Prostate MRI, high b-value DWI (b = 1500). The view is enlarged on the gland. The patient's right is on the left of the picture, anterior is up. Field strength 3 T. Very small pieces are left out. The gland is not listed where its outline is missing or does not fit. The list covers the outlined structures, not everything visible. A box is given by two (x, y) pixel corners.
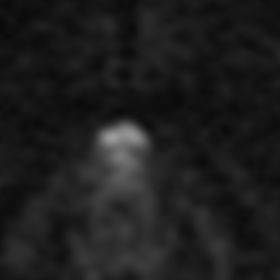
Prostate: box (59, 110)-(178, 217). The lesion is in the anterior gland on both sides of the midline, at box (97, 121)-(146, 158). Relative to the tissue around it, it is markedly hyperintense.